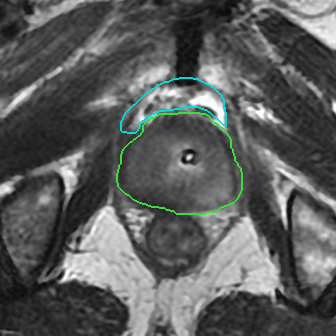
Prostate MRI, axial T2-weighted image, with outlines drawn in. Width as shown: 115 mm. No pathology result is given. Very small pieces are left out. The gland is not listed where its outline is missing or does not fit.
- The cyan line outlines the periprostatic adipose tissue.
- Outlined in green: the prostate gland.
This slice is at the mid-gland. On this slice the prostate is 42 mm wide and 34 mm front to back.